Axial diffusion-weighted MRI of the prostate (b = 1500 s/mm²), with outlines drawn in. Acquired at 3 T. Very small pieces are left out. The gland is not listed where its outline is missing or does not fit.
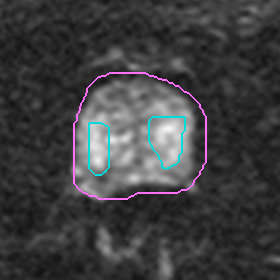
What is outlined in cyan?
A lesion in the left side of the gland and a lesion in the right side of the gland.
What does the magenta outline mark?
The prostate gland.